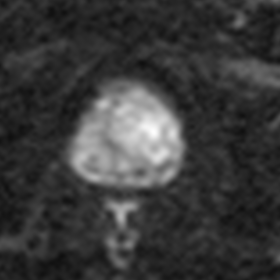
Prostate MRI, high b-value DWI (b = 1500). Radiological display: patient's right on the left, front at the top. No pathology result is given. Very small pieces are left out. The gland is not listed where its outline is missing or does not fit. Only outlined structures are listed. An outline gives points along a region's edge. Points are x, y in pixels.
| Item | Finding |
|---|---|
| Prostate gland | outline 115,71 135,71 162,86 191,126 191,163 161,193 96,193 65,174 73,126 95,86 |
| Lesion | none outlined |